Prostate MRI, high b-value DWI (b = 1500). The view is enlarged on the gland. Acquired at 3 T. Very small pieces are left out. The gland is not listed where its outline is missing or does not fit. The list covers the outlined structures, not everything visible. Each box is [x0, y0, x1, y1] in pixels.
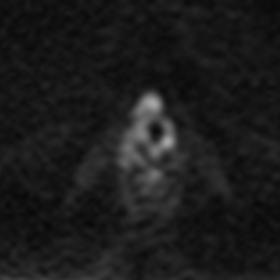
Position of the prostate: box [98, 73, 180, 184]. The lesion is in the right side of the gland, crossing the midline, in 2 parts on this slice, at box [112, 123, 155, 173]; box [130, 83, 166, 116]. It occupies about 40% of the gland on this slice. Relative to the tissue around it, it is markedly hyperintense.